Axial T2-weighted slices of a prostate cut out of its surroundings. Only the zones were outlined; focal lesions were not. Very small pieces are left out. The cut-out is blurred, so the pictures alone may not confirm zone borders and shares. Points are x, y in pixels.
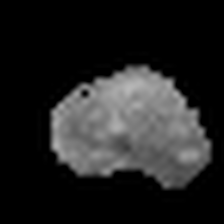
Picture 1. The peripheral zone (PZ) is at (86, 157).
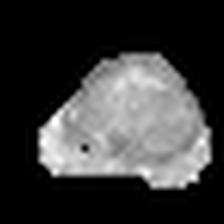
Picture 2. Position of the peripheral zone (PZ): (59, 152).
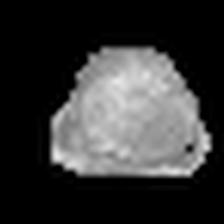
Picture 3. The peripheral zone (PZ) is at (74, 154).
{"central gland": "about 65% of the outlined gland"}